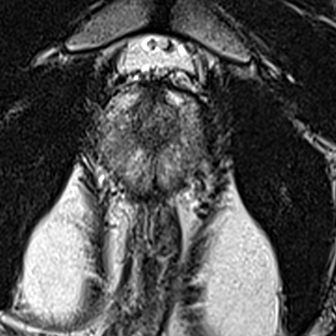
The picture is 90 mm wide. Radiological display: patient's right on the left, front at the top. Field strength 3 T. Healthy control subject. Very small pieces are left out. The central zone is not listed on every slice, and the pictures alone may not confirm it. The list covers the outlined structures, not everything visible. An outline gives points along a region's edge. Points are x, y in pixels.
{"study": "Axial T2-weighted MRI of the prostate", "peripheral zone": "right outline 126,87 140,87 129,113 150,159 132,190 103,156 105,112; left outline 176,93 193,101 203,127 201,164 181,186 168,177 162,164 164,153 184,137 184,115 171,97", "transition zone (TZ)": "outline 138,100 169,100 183,116 181,140 159,150 140,140 131,121", "anterior fibromuscular stroma": "outline 153,84 167,86 165,99 145,98 145,90", "peripheral zone signal": "hyperintense to the transition zone"}